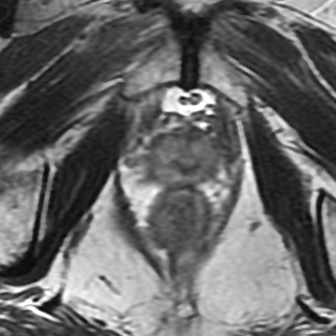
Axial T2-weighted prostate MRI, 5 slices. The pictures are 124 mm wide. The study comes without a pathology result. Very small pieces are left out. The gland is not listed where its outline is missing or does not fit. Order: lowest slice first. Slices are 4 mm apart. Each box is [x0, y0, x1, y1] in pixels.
Picture 1, apex. Position of the prostate: box [143, 123, 221, 188].
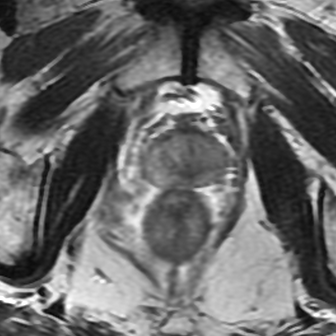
Picture 2, mid-gland. Prostate: box [139, 126, 231, 192]. The lesion lies in the left side of the gland: box [199, 145, 227, 173].
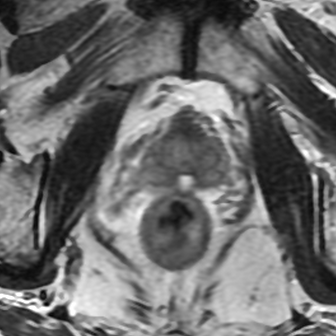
Picture 3, mid-gland. The prostate is at box [142, 110, 232, 190]. The lesion is in the left posterior gland, at box [202, 147, 222, 185].
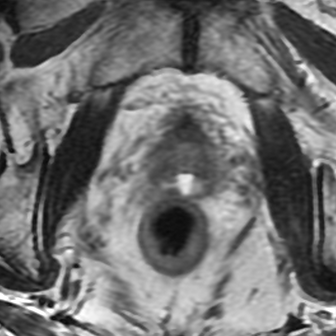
Picture 4, mid-gland. Prostate: box [146, 119, 225, 198]. The lesion (anterior gland on both sides of the midline): box [166, 124, 209, 147].
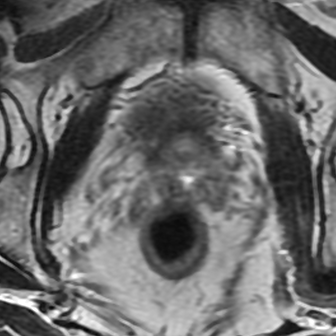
Picture 5. The prostate is at box [142, 128, 231, 208].
Largest cross-section on picture 5: 33 x 30 mm (transverse x anteroposterior). The lesion: left side of the gland, crossing the midline, mid-gland, outlined on pictures 2 to 4, largest on picture 4 (17 x 8 mm), about 1.1 mL; hypointense to the adjacent tissue on picture 4. The outlined periprostatic fat has a volume of about 21 mL, 1.5 times that of the gland.